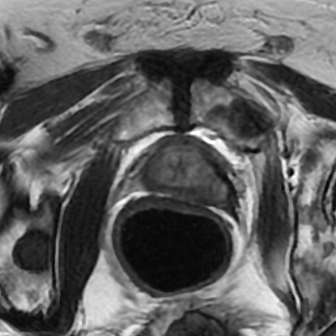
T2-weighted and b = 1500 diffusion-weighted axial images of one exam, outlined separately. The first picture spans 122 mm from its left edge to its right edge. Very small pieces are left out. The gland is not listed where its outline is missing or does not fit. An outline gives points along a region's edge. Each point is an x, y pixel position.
T2: lesion at outline 203,147 215,155 227,173 231,210 185,196 177,189.
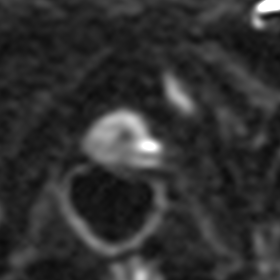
DWI: lesion at outline 138,123 157,123 172,137 173,175 162,185 119,179 119,145.
The lesion outlined on T2 is in the left side of the gland and measures 25 x 18 mm. The lesion outlined on DWI is in the left side of the gland, crossing the midline. It is mildly hypointense on T2 and markedly hyperintense on DWI.